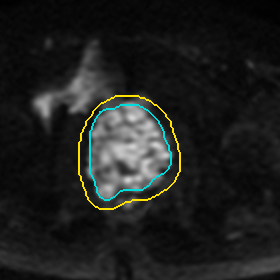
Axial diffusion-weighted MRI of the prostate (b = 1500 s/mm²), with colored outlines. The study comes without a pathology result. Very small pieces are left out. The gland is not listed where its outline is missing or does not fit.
- The yellow line outlines the prostate.
- Outlined in cyan: a lesion in the gland on both sides of the midline.